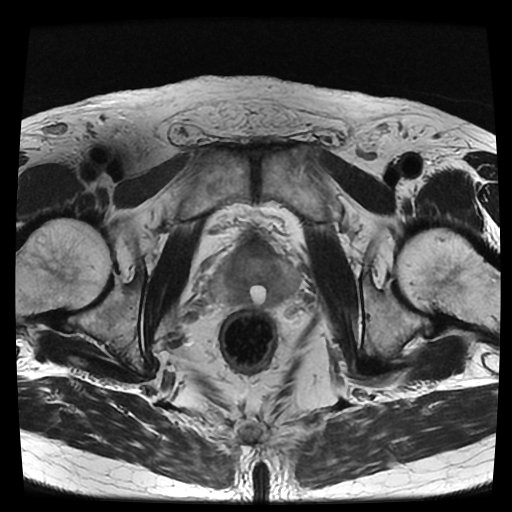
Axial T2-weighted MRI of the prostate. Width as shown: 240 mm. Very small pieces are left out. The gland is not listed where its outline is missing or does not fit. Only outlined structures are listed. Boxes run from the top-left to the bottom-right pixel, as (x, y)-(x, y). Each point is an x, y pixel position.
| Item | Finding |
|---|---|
| Prostate | box (207, 229)-(305, 309) |
| Central gland | (255, 262) |
| Periprostatic fat | (274, 216); anterior to and on both sides of the gland; 12 mm thick in the anterior midline; 1.0 times the gland's area |
| Lesion | midline anterior central gland; (253, 249); 16 x 8 mm; hypointense to the adjacent tissue |
| Central gland share | about 45% of the gland's area |